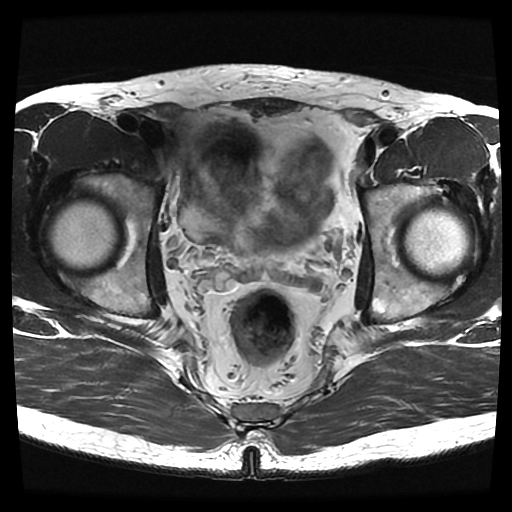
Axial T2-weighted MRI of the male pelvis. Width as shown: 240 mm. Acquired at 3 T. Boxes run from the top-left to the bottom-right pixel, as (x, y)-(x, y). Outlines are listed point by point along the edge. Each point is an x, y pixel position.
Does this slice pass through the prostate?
The prostate is not on this slice. The slice lies above the base of the gland.